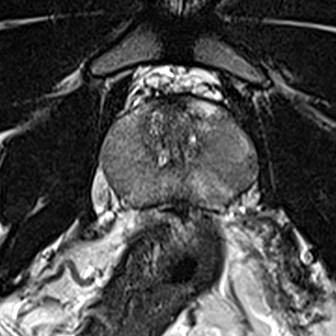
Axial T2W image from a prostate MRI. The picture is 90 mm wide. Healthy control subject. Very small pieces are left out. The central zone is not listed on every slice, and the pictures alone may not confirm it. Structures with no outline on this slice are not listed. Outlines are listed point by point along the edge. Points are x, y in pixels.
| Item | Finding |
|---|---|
| Peripheral zone (PZ) | outline 189,97 225,112 250,137 259,159 253,187 220,209 198,209 187,200 162,200 151,207 125,202 100,166 102,141 123,114 152,101 141,132 147,154 165,168 185,168 207,144 205,127 186,109 |
| Transition zone | outline 156,106 181,106 204,124 204,155 186,167 156,164 140,136 |
| Anterior fibromuscular stroma | outline 170,95 175,95 178,97 183,97 184,98 184,104 183,105 168,105 166,103 163,103 161,101 158,101 159,99 163,99 165,97 |